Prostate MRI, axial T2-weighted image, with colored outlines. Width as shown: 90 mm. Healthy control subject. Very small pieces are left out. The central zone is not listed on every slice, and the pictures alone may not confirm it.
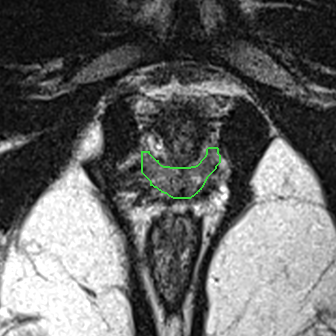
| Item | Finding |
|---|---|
| Green | peripheral zone (PZ) |